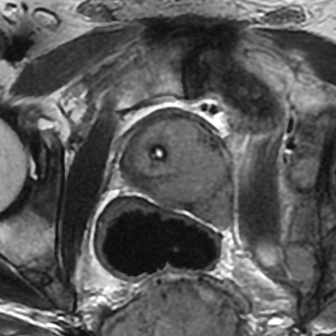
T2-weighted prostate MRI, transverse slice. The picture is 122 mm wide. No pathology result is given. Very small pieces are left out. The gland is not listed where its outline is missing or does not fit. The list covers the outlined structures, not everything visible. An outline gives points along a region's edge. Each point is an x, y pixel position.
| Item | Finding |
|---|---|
| Level | mid-gland |
| Prostate | outline (162, 111) (185, 112) (228, 147) (235, 176) (230, 233) (116, 177) (129, 135) |
| Periprostatic fat | outline (208, 92) (219, 95) (231, 114) (231, 127) (226, 138) (209, 125) (182, 110) (165, 109) (156, 112) (113, 141) (118, 122) (133, 108) (161, 99) (170, 101) (193, 99); anterior to the gland; 3 mm thick in the anterior midline |
| Lesion | left side of the gland, crossing the midline; outline (178, 118) (210, 138) (224, 157) (230, 172) (226, 227) (151, 186) (152, 179) (166, 173) (169, 167) (161, 130); 43 x 27 mm; about 55% of the gland's cross-section |
| Gland size | 42 x 43 mm (transverse x anteroposterior) |